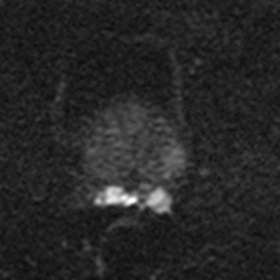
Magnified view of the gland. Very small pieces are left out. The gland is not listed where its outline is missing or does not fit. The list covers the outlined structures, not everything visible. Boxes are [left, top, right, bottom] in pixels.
Findings: Prostate MRI, high b-value DWI (b = 1500). The prostate gland is at box [86, 101, 184, 225]. The lesion (prostate region, across the midline): box [90, 172, 184, 225]. It takes up about 40% of the gland's cross-section. It is markedly hyperintense to the adjacent prostate tissue.